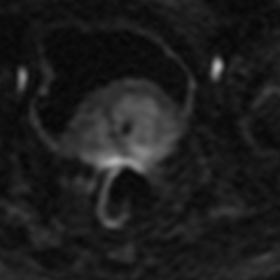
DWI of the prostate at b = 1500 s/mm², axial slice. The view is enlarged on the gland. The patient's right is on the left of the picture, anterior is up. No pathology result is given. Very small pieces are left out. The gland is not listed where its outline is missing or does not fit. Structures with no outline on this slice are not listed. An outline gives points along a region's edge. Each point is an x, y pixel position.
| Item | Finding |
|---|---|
| Prostate | outline 116,73 156,77 172,89 187,114 184,145 159,167 123,174 97,171 75,164 60,143 59,128 75,95 |
| Lesion | none outlined |